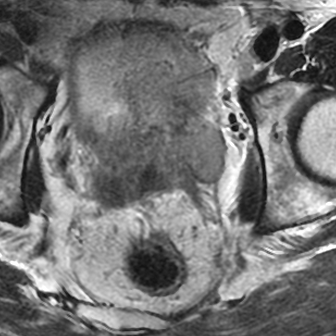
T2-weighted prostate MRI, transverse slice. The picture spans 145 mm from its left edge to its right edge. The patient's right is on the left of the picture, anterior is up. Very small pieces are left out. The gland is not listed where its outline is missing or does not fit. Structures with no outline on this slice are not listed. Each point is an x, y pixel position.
The lesion is in the prostate region, across the midline, at (189, 154). Size on this slice: 66 x 37 mm.